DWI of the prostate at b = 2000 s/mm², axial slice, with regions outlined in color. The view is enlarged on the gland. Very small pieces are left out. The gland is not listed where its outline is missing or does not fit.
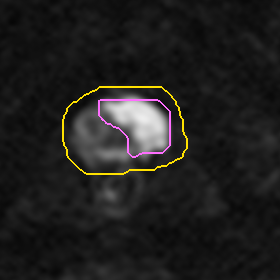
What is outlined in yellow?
The prostate gland.
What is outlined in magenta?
A lesion in the left side of the gland, crossing the midline.
Relative to the tissue around it, the lesion is markedly hyperintense.